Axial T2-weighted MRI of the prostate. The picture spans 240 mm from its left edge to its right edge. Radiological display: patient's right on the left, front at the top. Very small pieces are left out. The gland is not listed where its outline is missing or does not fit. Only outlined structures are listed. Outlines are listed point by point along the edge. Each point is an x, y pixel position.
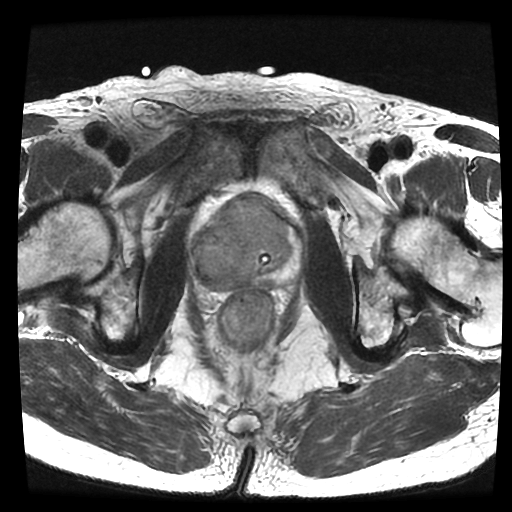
- This slice is at the mid-gland.
- Prostate: outline 245,192 273,200 297,219 303,233 302,267 293,281 280,287 211,292 195,274 192,245 225,202.
- Periprostatic fat: outline 258,177 274,179 283,183 295,198 301,214 301,220 292,217 272,200 261,195 246,192 225,202 210,216 195,235 188,239 193,214 204,196 212,188 233,181 251,180. It lies anterior to and on both sides of the gland.
- The lesion (gland on both sides of the midline): outline 244,195 267,200 287,214 292,255 279,267 273,253 256,260 255,266 273,280 270,285 212,289 200,278 193,251 223,207. Size on this slice: 51 x 40 mm. It occupies about 75% of the gland on this slice.
- The gland measures 52 mm transverse by 47 mm anteroposterior on this slice.